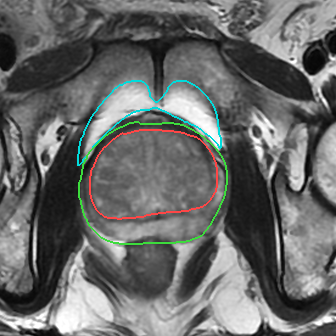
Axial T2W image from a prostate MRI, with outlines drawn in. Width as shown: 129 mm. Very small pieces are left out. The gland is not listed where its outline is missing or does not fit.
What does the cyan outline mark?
The periprostatic adipose tissue.
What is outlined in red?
The central gland.
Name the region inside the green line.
The prostate.
Level: mid-gland.